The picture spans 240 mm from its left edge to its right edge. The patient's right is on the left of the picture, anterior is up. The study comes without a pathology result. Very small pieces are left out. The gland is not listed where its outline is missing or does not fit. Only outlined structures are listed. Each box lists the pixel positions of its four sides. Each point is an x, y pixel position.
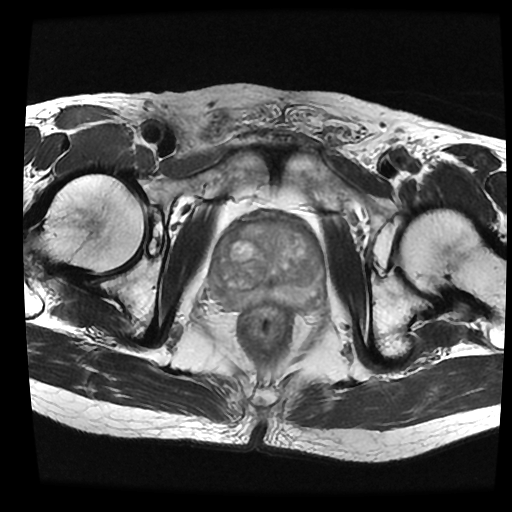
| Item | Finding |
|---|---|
| Study | Axial T2W image from a prostate MRI |
| Level | mid-gland |
| Prostate | box left=208, top=207, right=327, bottom=315 |
| Central gland | (280, 249) |
| Periprostatic fat | (249, 196); anterior to and on both sides of the gland; 12 mm thick in the anterior midline; 0.4 times the gland's area |
| Lesion | none outlined |
| Gland size | 57 x 51 mm (transverse x anteroposterior) |